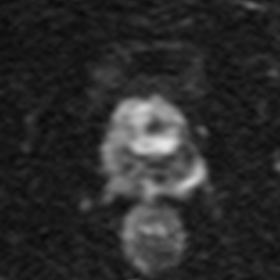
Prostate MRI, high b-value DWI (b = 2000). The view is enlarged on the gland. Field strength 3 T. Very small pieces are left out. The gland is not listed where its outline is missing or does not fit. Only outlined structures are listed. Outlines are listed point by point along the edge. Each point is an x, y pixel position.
Findings: Position of the prostate gland: outline 122,87 155,87 191,105 213,163 213,186 201,198 184,205 150,205 113,202 103,194 95,168 95,135 106,106. This slice has no outlined lesion.